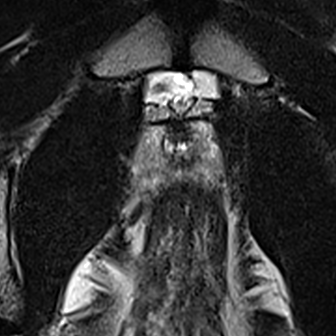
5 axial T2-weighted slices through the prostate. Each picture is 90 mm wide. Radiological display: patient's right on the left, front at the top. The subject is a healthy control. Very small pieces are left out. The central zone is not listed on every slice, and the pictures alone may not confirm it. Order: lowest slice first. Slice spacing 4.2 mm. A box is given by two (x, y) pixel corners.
Picture 1. Peripheral zone: box (133, 122)-(221, 189).
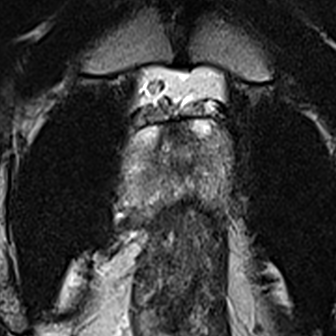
Picture 2. Position of the transition zone: box (155, 133)-(202, 174).
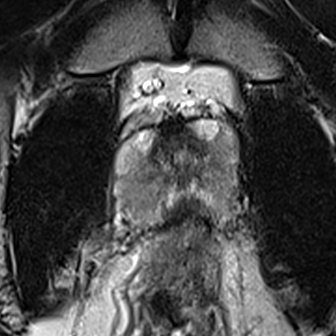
Picture 3. Transition zone: box (150, 133)-(208, 182).
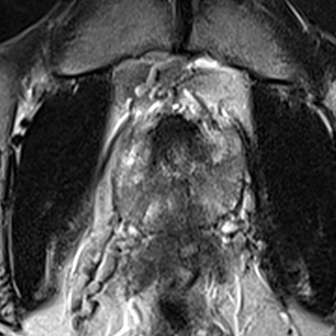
Picture 4. Transition zone: box (150, 131)-(211, 186).
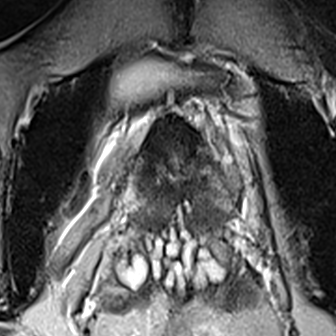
Picture 5. Transition zone: box (150, 139)-(211, 180).
Summary: At its widest (picture 4) the gland measures 35 mm transverse by 31 mm anteroposterior. About 20% of the outlined gland is transition zone. About 70% of the outlined gland is peripheral zone.